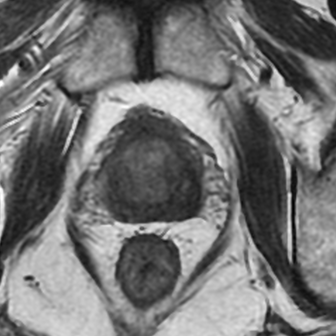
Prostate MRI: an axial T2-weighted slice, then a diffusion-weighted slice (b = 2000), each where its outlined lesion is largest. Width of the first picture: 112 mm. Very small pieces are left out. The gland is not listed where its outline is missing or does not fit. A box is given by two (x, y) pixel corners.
T2: lesion at box (102, 148)-(206, 229).
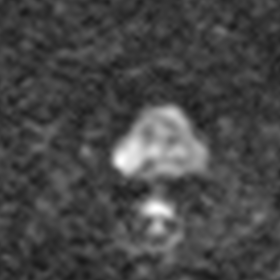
DWI: lesion at box (119, 132)-(147, 169).
The lesion outlined on T2 is in the prostate region, across the midline and measures 36 x 26 mm. The lesion outlined on DWI is in the right side of the gland.